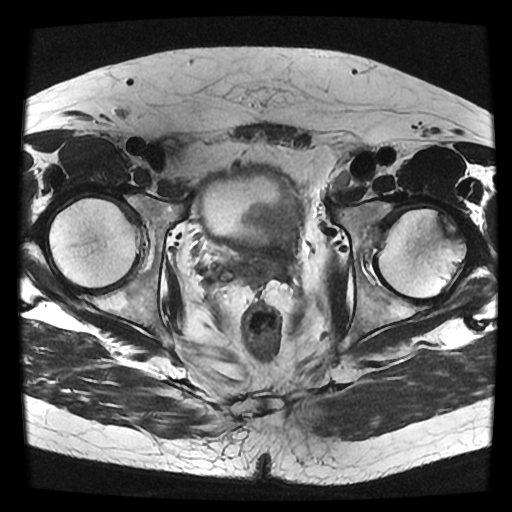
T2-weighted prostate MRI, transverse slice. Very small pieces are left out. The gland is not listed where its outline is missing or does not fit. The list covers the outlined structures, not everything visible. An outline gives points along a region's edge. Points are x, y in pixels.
The lesion is in the prostate region, across the midline, at outline (262, 247) (277, 247) (292, 257) (294, 284) (277, 282) (251, 290) (244, 282) (214, 280) (216, 266) (229, 253).